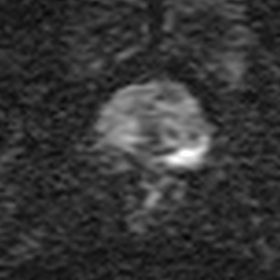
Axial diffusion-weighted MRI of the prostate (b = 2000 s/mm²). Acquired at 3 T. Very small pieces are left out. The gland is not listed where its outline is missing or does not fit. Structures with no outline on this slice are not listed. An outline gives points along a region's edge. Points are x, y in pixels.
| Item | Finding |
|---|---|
| Prostate | outline 137,74 184,78 204,98 219,130 218,154 204,169 181,177 125,170 94,147 90,109 98,93 117,78 |
| Lesion | left posterior gland; outline 205,126 211,127 211,154 203,162 179,169 173,166 157,166 149,161 150,152 161,152 183,144; markedly hyperintense to the adjacent tissue |